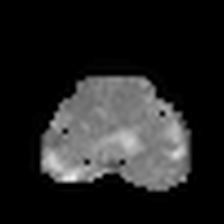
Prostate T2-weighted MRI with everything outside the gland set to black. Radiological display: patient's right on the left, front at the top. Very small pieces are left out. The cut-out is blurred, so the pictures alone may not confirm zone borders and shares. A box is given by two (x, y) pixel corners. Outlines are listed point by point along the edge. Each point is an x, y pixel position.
Picture 1. Peripheral zone (PZ): outline (159, 99) (182, 114) (191, 131) (191, 171) (185, 182) (167, 191) (149, 191) (113, 173) (92, 182) (56, 182) (41, 171) (41, 136) (65, 100) (63, 130) (68, 144) (88, 164) (118, 165) (155, 144) (165, 118).
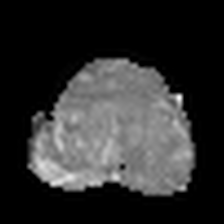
Picture 2. Peripheral zone (PZ), in 2 parts: outline (38, 112) (44, 112) (49, 121) (50, 149) (66, 169) (91, 169) (96, 165) (135, 169) (140, 165) (162, 164) (182, 131) (184, 113) (191, 122) (191, 138) (196, 149) (191, 180) (186, 190) (167, 196) (144, 195) (115, 182) (83, 191) (65, 191) (51, 186) (28, 167) (28, 140) (32, 135) (32, 119); box (174, 95)-(182, 105).
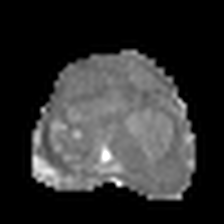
Picture 3. Position of the peripheral zone (PZ): outline (179, 100) (186, 104) (187, 118) (196, 140) (195, 172) (181, 199) (150, 200) (111, 182) (92, 191) (56, 191) (33, 177) (32, 132) (40, 119) (41, 109) (48, 104) (50, 125) (45, 141) (50, 153) (61, 164) (79, 173) (136, 173) (149, 165) (162, 164) (173, 153) (173, 127).
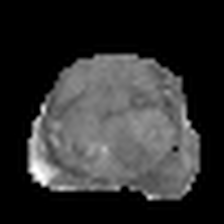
Picture 4. Position of the peripheral zone (PZ): outline (48, 96) (50, 106) (45, 114) (45, 136) (59, 162) (107, 178) (142, 178) (153, 173) (177, 149) (188, 122) (200, 136) (200, 171) (191, 189) (179, 200) (150, 200) (127, 187) (118, 191) (52, 191) (34, 182) (28, 172) (28, 140) (32, 135) (32, 123) (41, 113) (41, 105).
About 65% of the outlined gland is central gland. The peripheral zone accounts for about 35% of the outlined gland volume.